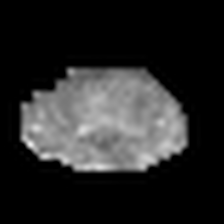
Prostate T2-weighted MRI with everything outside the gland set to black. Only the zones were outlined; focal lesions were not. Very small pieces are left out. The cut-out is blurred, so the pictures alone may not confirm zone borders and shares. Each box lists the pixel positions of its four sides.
Picture 1. The central gland is at box left=50, top=68, right=170, bottom=154.
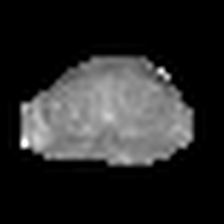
Picture 2. Central gland: box left=44, top=56, right=182, bottom=137.
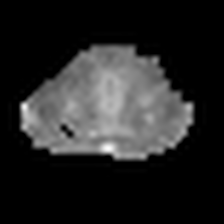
Picture 3. Central gland: box left=50, top=45, right=170, bottom=137.
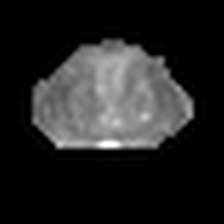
Picture 4. The central gland is at box left=55, top=39, right=170, bottom=137.
- The central gland accounts for about 65% of the outlined gland volume.
- The peripheral zone accounts for about 35% of the outlined gland volume.